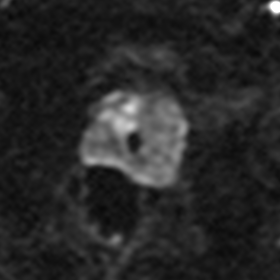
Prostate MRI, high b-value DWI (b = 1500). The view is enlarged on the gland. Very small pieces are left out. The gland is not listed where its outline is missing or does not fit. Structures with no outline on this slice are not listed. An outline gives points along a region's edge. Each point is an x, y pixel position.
- Prostate: outline 105,72 166,79 187,96 200,115 190,169 183,183 162,197 141,197 112,175 82,174 68,164 72,128 81,119 91,84.
- The lesion (right anterior gland, crossing the midline): outline 116,82 133,82 148,96 142,138 133,143 114,142 91,119 95,95. It is hyperintense to the adjacent prostate tissue.